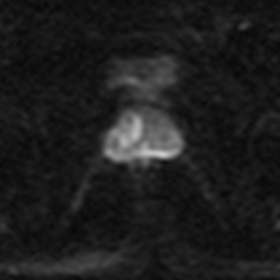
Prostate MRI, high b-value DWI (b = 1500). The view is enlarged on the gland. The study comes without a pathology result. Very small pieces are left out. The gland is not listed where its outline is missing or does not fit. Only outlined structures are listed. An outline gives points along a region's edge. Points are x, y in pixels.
- Prostate gland: outline (130, 104) (151, 104) (169, 112) (189, 144) (188, 152) (174, 161) (106, 161) (103, 134) (116, 114).
- The lesion is in the right side of the gland, at outline (128, 109) (143, 114) (146, 136) (137, 147) (117, 150) (113, 145) (113, 131). It occupies about 25% of the gland on this slice. It is hyperintense to the adjacent prostate tissue.